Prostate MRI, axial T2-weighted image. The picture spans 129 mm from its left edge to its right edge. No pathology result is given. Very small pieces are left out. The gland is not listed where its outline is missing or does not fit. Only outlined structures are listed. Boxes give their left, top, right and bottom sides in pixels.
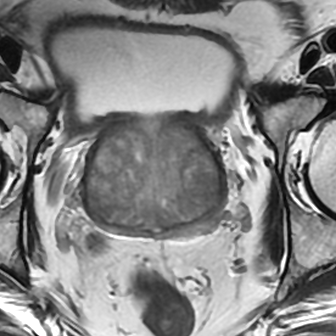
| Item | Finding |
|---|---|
| Prostate | box left=82, top=115, right=228, bottom=236 |
| Lesion | none outlined |